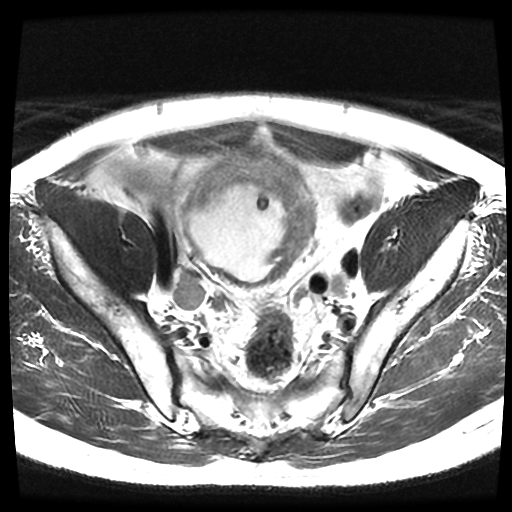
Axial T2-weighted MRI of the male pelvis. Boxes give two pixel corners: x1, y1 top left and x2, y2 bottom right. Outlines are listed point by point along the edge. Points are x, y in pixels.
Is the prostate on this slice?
This slice does not pass through the prostate. The slice is superior to the prostate base.